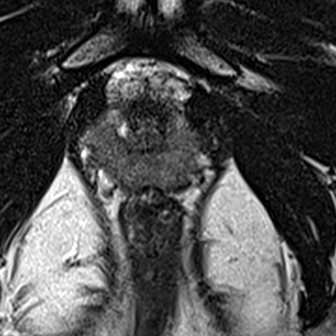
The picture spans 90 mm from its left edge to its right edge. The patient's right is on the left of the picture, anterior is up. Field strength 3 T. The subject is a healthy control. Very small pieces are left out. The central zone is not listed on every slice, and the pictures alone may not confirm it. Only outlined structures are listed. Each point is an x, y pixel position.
- Axial T2-weighted MRI of the prostate.
- Position of the peripheral zone: (158, 172).
- The anterior fibromuscular stroma (AFMS) is at (141, 107).